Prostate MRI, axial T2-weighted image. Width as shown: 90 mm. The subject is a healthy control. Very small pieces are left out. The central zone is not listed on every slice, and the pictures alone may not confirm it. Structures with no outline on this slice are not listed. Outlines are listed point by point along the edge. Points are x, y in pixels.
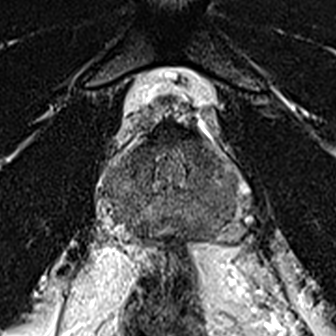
- The peripheral zone (PZ) lies on both sides: on the right at outline (130, 151) (137, 151) (133, 174) (143, 194) (166, 204) (156, 226) (140, 235) (124, 228) (107, 195) (109, 173); on the left at outline (208, 151) (226, 163) (238, 192) (238, 210) (215, 236) (182, 210) (210, 179).
- Transition zone: outline (153, 140) (191, 142) (207, 154) (205, 184) (187, 198) (144, 196) (134, 157).
- Anterior fibromuscular stroma (AFMS): outline (162, 127) (187, 127) (199, 141) (144, 141).
- The transition zone makes up about 35% of the gland's cross-section.